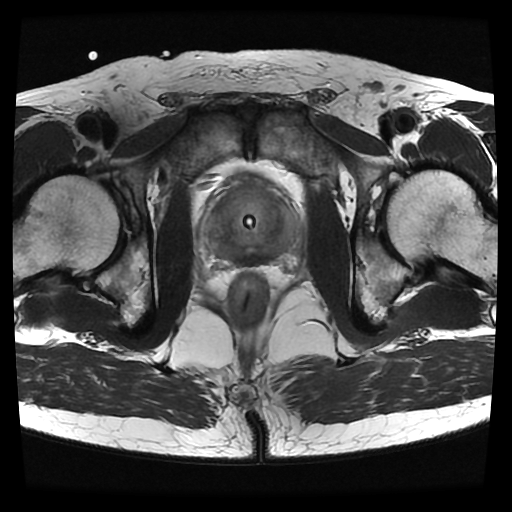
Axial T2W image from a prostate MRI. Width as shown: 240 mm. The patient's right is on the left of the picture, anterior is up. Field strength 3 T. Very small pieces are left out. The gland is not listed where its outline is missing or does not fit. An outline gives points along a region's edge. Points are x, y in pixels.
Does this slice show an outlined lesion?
Yes, one.
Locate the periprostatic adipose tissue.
Outline (225, 158) (275, 159) (286, 165) (298, 174) (305, 185) (309, 217) (302, 215) (293, 195) (282, 185) (261, 174) (241, 173) (217, 184) (207, 192) (194, 223) (190, 224) (191, 192) (195, 178) (206, 165).
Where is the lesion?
Outline (212, 210) (215, 211) (215, 218) (219, 229) (241, 247) (243, 251) (242, 262) (233, 263) (224, 261) (208, 249) (204, 238) (204, 229) (208, 215).
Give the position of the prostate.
Outline (240, 172) (262, 173) (283, 185) (304, 215) (305, 239) (263, 268) (234, 269) (217, 261) (205, 254) (197, 235) (196, 215) (207, 191).
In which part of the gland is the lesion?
In the right posterior gland.
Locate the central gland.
Outline (239, 180) (268, 185) (287, 206) (287, 226) (276, 245) (244, 251) (218, 228) (216, 198).